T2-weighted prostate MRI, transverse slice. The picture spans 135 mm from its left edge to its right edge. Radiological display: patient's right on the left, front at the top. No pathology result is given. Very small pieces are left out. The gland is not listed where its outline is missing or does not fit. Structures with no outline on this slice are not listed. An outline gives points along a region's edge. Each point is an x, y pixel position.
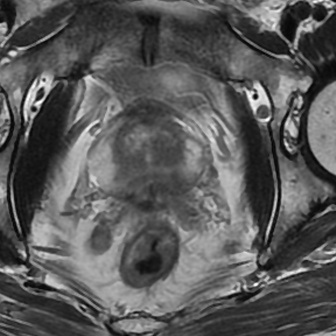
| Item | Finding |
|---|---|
| Prostate | outline 141,96 175,104 209,140 207,178 181,199 145,189 135,199 119,201 89,185 89,144 |
| Central gland | outline 142,104 162,107 176,118 188,130 187,148 173,167 124,177 114,163 113,145 118,129 |
| Periprostatic adipose tissue | outline 168,60 230,82 244,137 241,168 261,229 251,253 230,239 210,142 177,107 152,97 131,103 92,142 62,221 37,209 80,78 108,63 156,66; anterior to and on both sides of the gland; 12 mm thick in the anterior midline |
| Lesion | left anterior central gland; outline 154,117 176,122 187,132 187,137 184,140 179,140 166,130 151,126; 16 x 6 mm |
| Gland size | 50 x 42 mm (transverse x anteroposterior) |